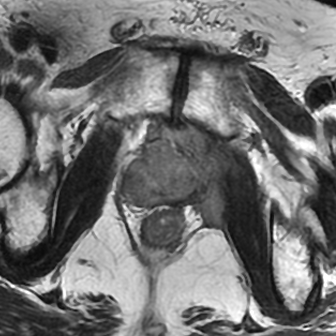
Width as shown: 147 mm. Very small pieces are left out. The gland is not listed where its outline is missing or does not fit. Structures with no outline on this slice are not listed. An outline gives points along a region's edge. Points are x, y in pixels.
- Axial T2W image from a prostate MRI.
- The prostate gland is at outline 177,122 199,125 233,149 219,227 192,211 133,207 122,196 122,174 135,150 151,133.
- Position of the periprostatic fat: outline 143,115 146,117 146,122 151,123 147,135 136,151 127,157 119,157 120,143 127,129 135,119. It is outlined to the right of the prostate.
- The lesion lies in the left side of the gland: outline 186,129 197,130 216,141 225,155 222,189 212,213 202,209 196,168 175,146 177,133. It measures 39 x 19 mm. It takes up about 30% of the gland's cross-section. Relative to the tissue around it, it is mildly hypointense.
- On this slice the prostate is 48 mm wide and 45 mm front to back.